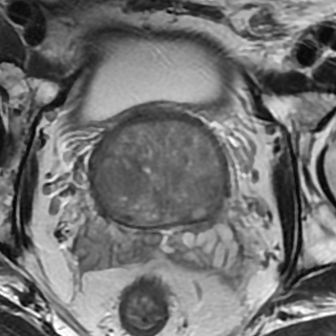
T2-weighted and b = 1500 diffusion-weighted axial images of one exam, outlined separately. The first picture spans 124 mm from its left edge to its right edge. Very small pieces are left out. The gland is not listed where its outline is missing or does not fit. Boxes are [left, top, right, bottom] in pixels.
T2: lesion at box [102, 155, 147, 202].
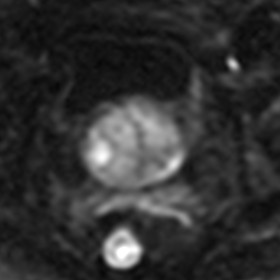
DWI: lesion at box [79, 125, 118, 170].
The lesion outlined on T2 is in the right side of the gland and measures 19 x 16 mm. The lesion outlined on DWI is in the right side of the gland. It is hyperintense on DWI.